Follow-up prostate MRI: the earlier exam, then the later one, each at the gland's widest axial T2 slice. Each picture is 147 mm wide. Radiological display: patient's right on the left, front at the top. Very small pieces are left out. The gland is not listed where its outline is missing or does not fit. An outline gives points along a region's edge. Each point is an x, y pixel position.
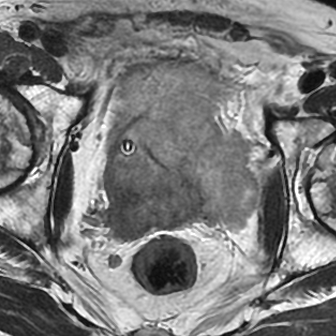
Prostate gland: outline (177, 54) (199, 56) (234, 82) (237, 100) (227, 119) (254, 135) (265, 203) (253, 231) (243, 239) (198, 230) (117, 248) (105, 242) (97, 230) (104, 198) (98, 158) (118, 122) (114, 74) (135, 59).
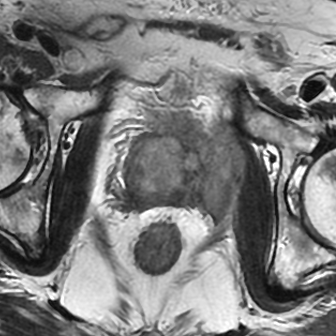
The prostate gland is at outline (168, 108) (189, 108) (208, 119) (214, 112) (229, 116) (250, 149) (248, 194) (227, 229) (207, 230) (190, 212) (133, 211) (118, 199) (114, 171) (129, 139).
Findings: The gland's cross-section has decreased from 73 x 84 mm to 61 x 54 mm (transverse x anteroposterior).